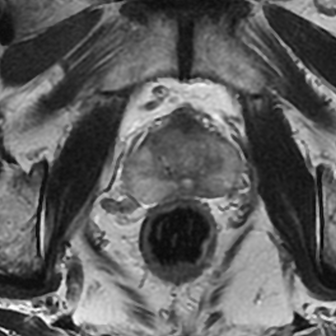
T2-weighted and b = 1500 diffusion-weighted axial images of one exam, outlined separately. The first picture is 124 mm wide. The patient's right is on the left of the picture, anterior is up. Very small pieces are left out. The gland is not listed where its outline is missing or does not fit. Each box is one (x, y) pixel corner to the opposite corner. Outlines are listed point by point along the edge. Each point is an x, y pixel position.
T2: lesion at outline 175,115 189,115 194,120 199,121 201,123 199,131 171,134 163,140 161,146 152,148 149,134 157,131.
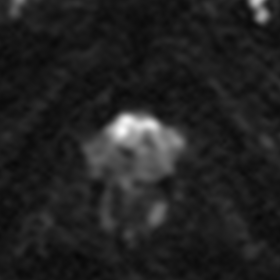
DWI: lesion at box (101, 100) to (165, 151).
The lesion outlined on T2 is in the anterior gland on both sides of the midline and measures 20 x 9 mm. The lesion outlined on DWI is in the anterior gland on both sides of the midline. It is hypointense on T2 and markedly hyperintense on DWI.